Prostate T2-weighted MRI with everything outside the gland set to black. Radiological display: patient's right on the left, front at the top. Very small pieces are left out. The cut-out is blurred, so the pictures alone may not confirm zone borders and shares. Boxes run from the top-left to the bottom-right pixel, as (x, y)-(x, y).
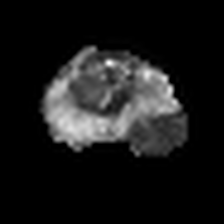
Picture 1. Position of the central gland: box (73, 51)-(135, 113).
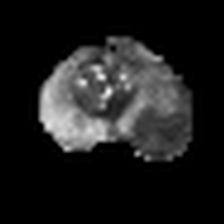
Picture 2. Position of the central gland: box (73, 46)-(135, 118).
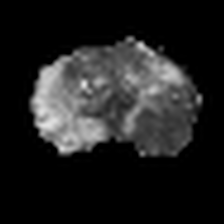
Picture 3. Central gland: box (73, 46)-(140, 118).
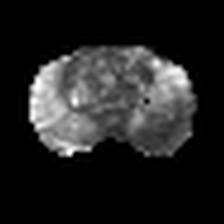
Picture 4. Position of the central gland: box (58, 46)-(154, 118).
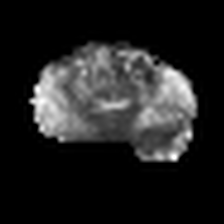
Picture 5. Central gland: box (63, 41)-(164, 113).
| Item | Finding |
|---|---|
| Central gland | about 30% of the outlined gland |
| Peripheral zone | about 70% of the outlined gland |